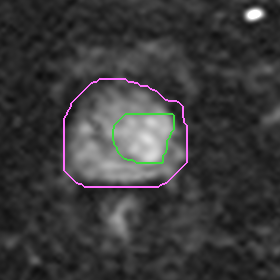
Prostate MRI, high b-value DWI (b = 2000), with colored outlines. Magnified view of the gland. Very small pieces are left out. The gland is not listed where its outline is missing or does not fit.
- The magenta line outlines the prostate.
- Outlined in green: a lesion in the left side of the gland, crossing the midline.
Relative to the tissue around it, the lesion is hyperintense.